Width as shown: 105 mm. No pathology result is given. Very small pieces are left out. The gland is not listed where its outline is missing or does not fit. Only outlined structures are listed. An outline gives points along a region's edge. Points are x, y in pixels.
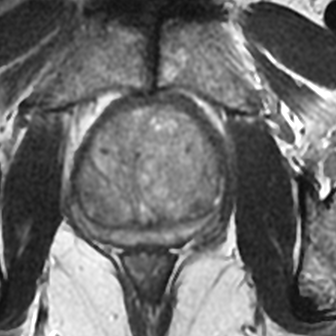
Axial T2-weighted MRI of the prostate. The slice passes through the prostate at the mid-gland. The prostate gland is at outline 134,99 182,102 221,140 230,194 222,222 201,241 110,247 80,236 64,213 83,143 115,102. Position of the central gland: outline 135,107 173,108 206,135 219,193 194,223 112,232 79,218 74,181 88,147 111,117. The periprostatic fat is at outline 160,88 192,88 201,91 223,114 230,127 232,140 227,141 198,108 178,97 118,99 107,118 94,129 84,144 68,188 64,188 62,170 65,136 72,113 80,105 106,91. It lies anterior to and on both sides of the gland, more on the right. No lesion is outlined on this slice. About 70% of the gland's area here is central gland.